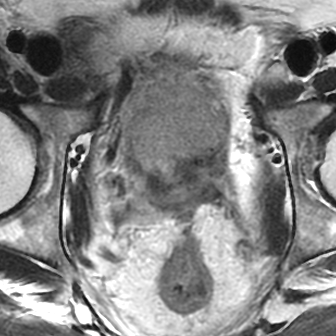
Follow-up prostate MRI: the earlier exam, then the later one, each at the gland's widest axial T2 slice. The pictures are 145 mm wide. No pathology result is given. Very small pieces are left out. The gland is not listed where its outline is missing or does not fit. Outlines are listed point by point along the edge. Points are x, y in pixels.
Position of the prostate gland: outline (165, 79) (211, 88) (229, 120) (217, 156) (235, 167) (232, 200) (184, 225) (158, 220) (140, 204) (138, 187) (149, 172) (132, 166) (121, 134) (129, 97) (148, 81).
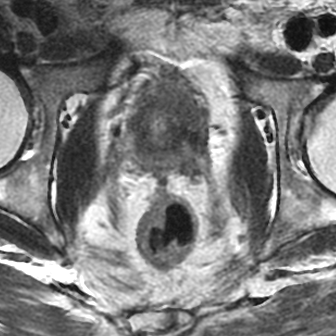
Position of the prostate gland: outline (167, 69) (192, 77) (216, 109) (218, 148) (202, 182) (140, 178) (119, 161) (122, 125) (141, 84).
{"gland cross-section": "48 x 62 mm, then 42 x 48 mm (transverse x anteroposterior)"}